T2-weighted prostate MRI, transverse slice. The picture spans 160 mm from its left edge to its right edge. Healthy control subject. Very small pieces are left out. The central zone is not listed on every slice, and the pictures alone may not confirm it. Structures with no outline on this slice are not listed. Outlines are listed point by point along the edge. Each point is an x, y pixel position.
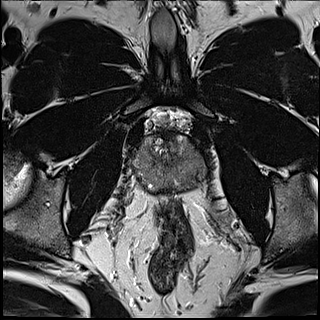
Peripheral zone (PZ): outline (150, 138) (155, 138) (154, 155) (158, 163) (164, 166) (179, 163) (185, 154) (185, 140) (190, 140) (200, 152) (203, 175) (185, 190) (152, 191) (137, 169) (138, 150). Anterior fibromuscular stroma: outline (160, 133) (173, 133) (176, 137) (157, 137) (156, 136) (156, 134) (159, 134).